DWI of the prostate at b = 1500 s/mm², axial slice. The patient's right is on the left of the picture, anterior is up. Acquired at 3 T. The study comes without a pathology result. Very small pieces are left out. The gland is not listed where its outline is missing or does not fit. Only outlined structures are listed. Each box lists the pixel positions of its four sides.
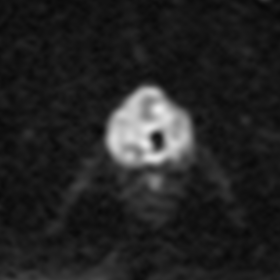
The prostate gland is at box left=94, top=80, right=202, bottom=180. No lesion is outlined on this slice.